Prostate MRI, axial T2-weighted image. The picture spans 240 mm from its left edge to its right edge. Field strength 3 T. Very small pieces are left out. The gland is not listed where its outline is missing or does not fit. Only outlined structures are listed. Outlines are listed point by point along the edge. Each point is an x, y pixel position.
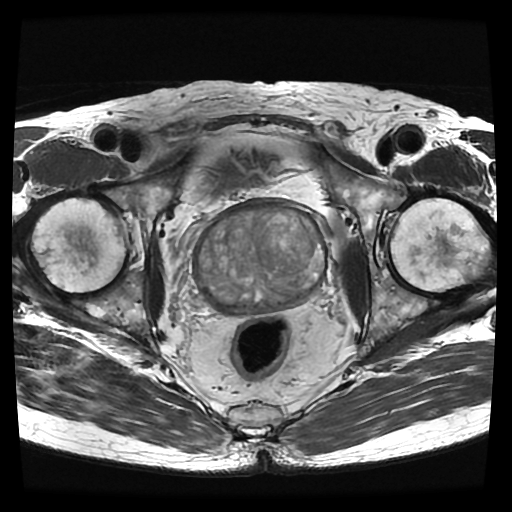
Position of the prostate: outline 254,206 310,215 326,251 324,274 295,302 255,311 225,310 199,282 199,253 216,221. Position of the central gland: outline 254,206 310,215 326,251 324,274 295,302 255,311 225,310 199,282 199,253 216,221. Position of the periprostatic fat: outline 289,159 306,160 317,167 323,193 339,207 346,219 347,255 341,277 342,294 334,298 325,294 329,278 330,241 316,218 300,204 265,199 220,215 197,235 190,254 192,276 204,302 217,311 202,316 181,313 169,293 164,240 192,173 203,170 217,192 241,192 263,182. It is outlined anterior to and on both sides of the prostate. In the midline the fat in front of the gland is 8 mm thick. Fat-to-gland area ratio on this slice: about 0.9. This slice has no outlined lesion. On this slice the prostate is 59 mm wide and 48 mm front to back.